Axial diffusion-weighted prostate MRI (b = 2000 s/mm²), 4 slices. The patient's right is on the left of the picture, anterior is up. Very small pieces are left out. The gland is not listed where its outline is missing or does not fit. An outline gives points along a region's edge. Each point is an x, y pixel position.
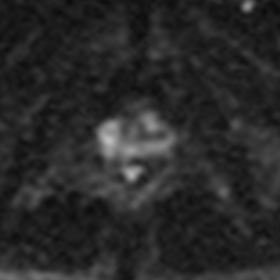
Picture 1. Prostate: outline (135, 97) (173, 120) (177, 147) (170, 168) (157, 181) (120, 188) (90, 162) (86, 120) (98, 108) (130, 104). The lesion is in the right side of the gland, at outline (102, 116) (121, 116) (126, 121) (126, 161) (121, 166) (110, 166) (98, 151) (97, 124).
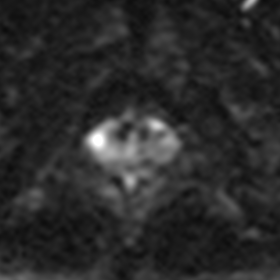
Picture 2. Position of the prostate: outline (112, 100) (141, 100) (177, 124) (174, 164) (153, 185) (135, 192) (117, 192) (79, 151) (82, 121). The lesion (right side of the gland): outline (95, 116) (118, 116) (122, 120) (123, 135) (137, 150) (137, 161) (129, 169) (109, 169) (91, 151) (87, 131).
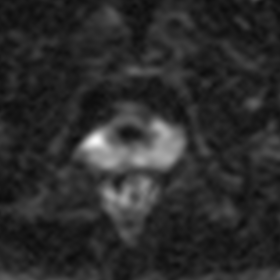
Picture 3. Position of the prostate: outline (117, 94) (167, 94) (187, 110) (191, 145) (180, 165) (161, 180) (95, 180) (62, 158) (62, 127) (84, 112) (88, 102). The lesion is in the right side of the gland, at outline (86, 118) (112, 126) (111, 156) (87, 160) (72, 151) (72, 127).
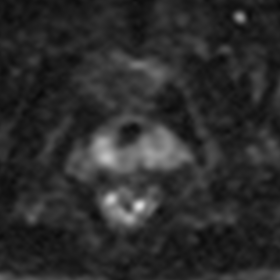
Picture 4. The prostate is at outline (109, 101) (121, 108) (157, 112) (186, 126) (198, 143) (194, 168) (179, 180) (140, 187) (98, 187) (77, 180) (65, 160) (69, 135) (81, 116). The lesion lies in the right side of the gland: outline (95, 123) (114, 123) (122, 134) (126, 168) (118, 180) (95, 180) (83, 164) (83, 139).
The lesion is in the right side of the gland, on pictures 1 to 4; hyperintense to the adjacent tissue on picture 4.